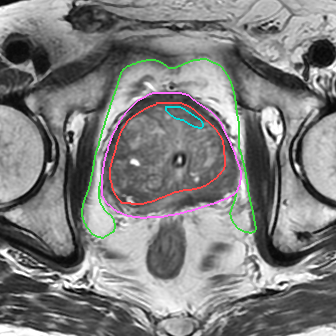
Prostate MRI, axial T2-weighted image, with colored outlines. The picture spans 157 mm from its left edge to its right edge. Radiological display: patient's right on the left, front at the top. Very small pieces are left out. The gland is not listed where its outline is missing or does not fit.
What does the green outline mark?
The periprostatic fat.
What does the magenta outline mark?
The prostate.
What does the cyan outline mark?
A lesion in the left anterior central gland.
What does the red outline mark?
The central gland.
The slice passes through the prostate at the mid-gland. Relative to the tissue around it, the lesion is mildly hypointense.